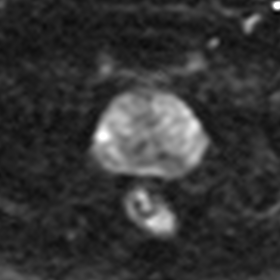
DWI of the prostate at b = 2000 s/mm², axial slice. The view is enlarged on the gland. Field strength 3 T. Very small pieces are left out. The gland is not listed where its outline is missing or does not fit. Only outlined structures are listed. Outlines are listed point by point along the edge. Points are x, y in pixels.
Findings: The prostate is at outline 125,82 170,89 205,115 212,153 204,167 163,182 128,182 93,166 87,156 87,124 99,102. No lesion is outlined on this slice.